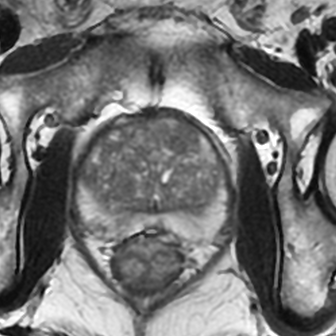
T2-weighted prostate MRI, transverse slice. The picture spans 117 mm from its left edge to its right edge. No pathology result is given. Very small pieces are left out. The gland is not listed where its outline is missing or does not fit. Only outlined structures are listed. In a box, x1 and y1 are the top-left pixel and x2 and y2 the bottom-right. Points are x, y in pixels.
{"prostate gland": "box x1=73 y1=108 x2=235 y2=247", "central gland": "(154, 165)", "periprostatic adipose tissue": "(226, 137); anterior to and on both sides of the gland; 4 mm thick in the anterior midline", "lesion": "left anterior central gland; (180, 140); 15 x 12 mm; mildly hypointense to the adjacent tissue"}